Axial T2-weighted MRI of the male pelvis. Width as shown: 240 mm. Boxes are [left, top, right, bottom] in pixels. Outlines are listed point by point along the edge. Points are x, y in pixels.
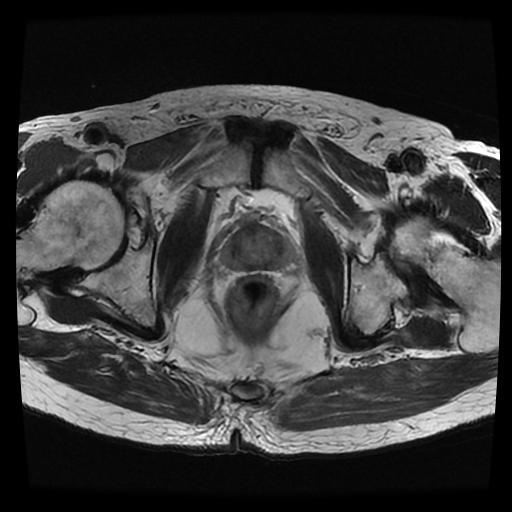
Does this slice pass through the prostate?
Yes.
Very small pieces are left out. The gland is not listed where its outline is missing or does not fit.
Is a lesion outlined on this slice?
Yes, one.
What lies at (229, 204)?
The periprostatic adipose tissue.
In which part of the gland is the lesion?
In the right central gland and peripheral zone.
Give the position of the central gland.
Box [235, 222, 283, 268].
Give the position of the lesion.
Box [231, 242, 241, 259].
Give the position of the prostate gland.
Box [218, 218, 295, 276].
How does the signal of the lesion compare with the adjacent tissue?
Hypointense.